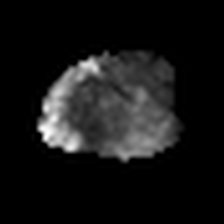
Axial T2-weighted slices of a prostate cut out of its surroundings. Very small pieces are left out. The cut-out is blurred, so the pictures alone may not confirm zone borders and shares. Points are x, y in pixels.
Picture 1. The peripheral zone is at (58, 130).
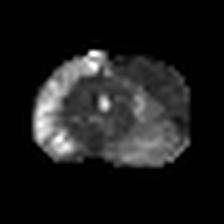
Picture 2. Position of the peripheral zone: (50, 127).
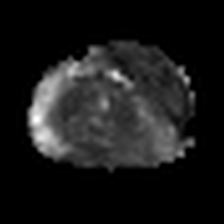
Picture 3. Peripheral zone: (167, 143).
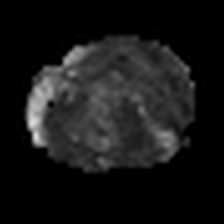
Picture 4. Position of the peripheral zone: (91, 159).
- About 65% of the outlined gland is central gland.